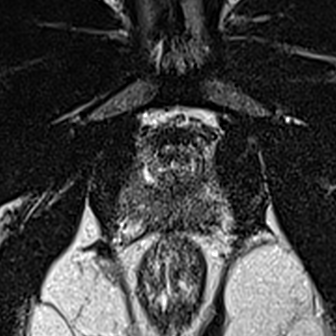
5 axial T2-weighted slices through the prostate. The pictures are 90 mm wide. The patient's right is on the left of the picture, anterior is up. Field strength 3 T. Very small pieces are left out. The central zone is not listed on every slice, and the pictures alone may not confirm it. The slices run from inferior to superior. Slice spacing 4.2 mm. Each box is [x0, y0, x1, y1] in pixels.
Picture 1. Position of the peripheral zone: box [130, 168, 216, 226].
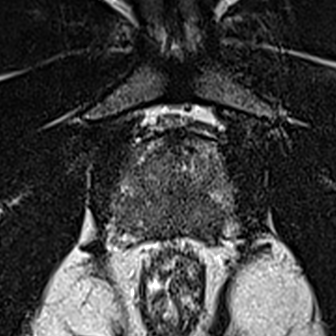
Picture 2. Position of the anterior fibromuscular stroma (AFMS): box [152, 138, 194, 149].
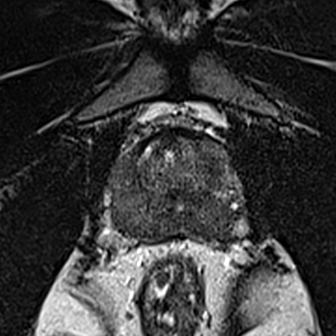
Picture 3. Anterior fibromuscular stroma (AFMS): box [144, 130, 201, 143].
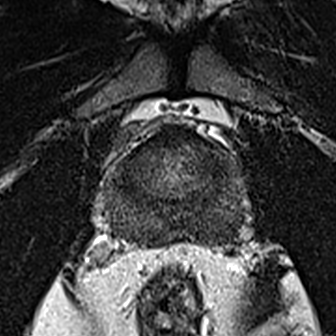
Picture 4. The anterior fibromuscular stroma (AFMS) is at box [144, 130, 206, 143].
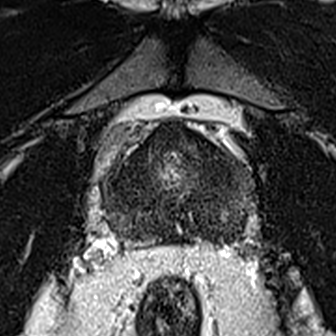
Picture 5. Position of the anterior fibromuscular stroma (AFMS): box [152, 125, 208, 147].
- At its widest the gland measures about 37 mm transverse by 31 mm anteroposterior.
- About 30% of the outlined gland is transition zone.